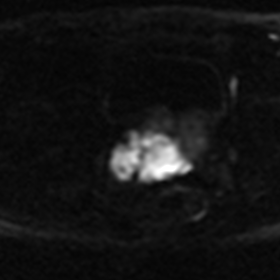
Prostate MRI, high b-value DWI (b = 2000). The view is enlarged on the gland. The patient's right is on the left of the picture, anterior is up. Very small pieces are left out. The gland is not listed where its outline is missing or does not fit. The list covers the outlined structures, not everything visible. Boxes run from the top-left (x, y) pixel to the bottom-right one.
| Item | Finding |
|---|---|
| Prostate gland | box (104, 111) to (209, 190) |
| Lesion | gland on both sides of the midline; box (107, 127) to (195, 178); about 55% of the gland's cross-section |